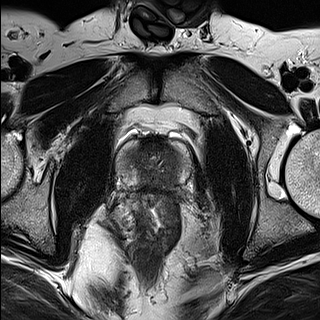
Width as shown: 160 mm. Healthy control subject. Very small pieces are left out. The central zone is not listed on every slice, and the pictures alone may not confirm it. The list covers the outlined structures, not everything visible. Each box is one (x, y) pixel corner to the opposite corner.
- T2-weighted prostate MRI, transverse slice.
- The peripheral zone lies on both sides: on the right at box (116, 139) to (142, 187); on the left at box (171, 140) to (191, 186).
- The transition zone (TZ) is at box (136, 148) to (178, 176).
- Central zone (CZ): box (140, 176) to (175, 191).
- Position of the anterior fibromuscular stroma (AFMS): box (140, 137) to (172, 149).
- The gland measures 38 mm transverse by 27 mm anteroposterior on this slice.
- The transition zone makes up about 30% of the gland's cross-section.
- The peripheral zone is hyperintense to the transition zone.